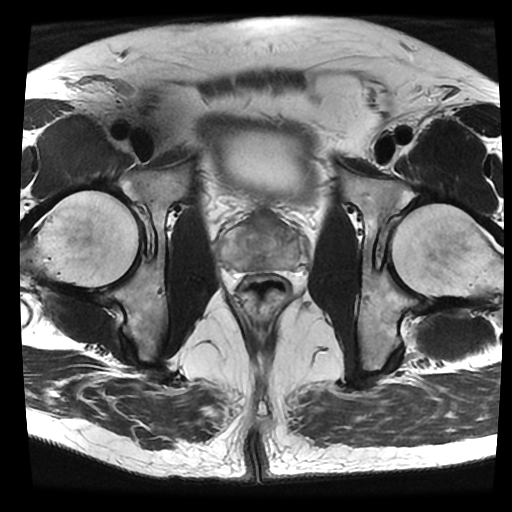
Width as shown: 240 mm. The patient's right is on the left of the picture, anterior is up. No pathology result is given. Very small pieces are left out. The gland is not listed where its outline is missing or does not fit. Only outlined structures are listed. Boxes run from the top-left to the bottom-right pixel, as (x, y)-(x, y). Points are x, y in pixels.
{"study": "Prostate MRI, axial T2-weighted image", "level": "mid-gland", "prostate gland": "box (214, 208)-(313, 278)", "central gland": "(266, 232)", "periprostatic fat": "(219, 201); anterior to and on both sides of the gland", "lesion": "right posterior peripheral zone, crossing the midline; (258, 263); 13 x 9 mm; mildly hypointense to the adjacent tissue", "gland size": "46 x 33 mm (transverse x anteroposterior)", "central gland share": "about 25% of the gland's area"}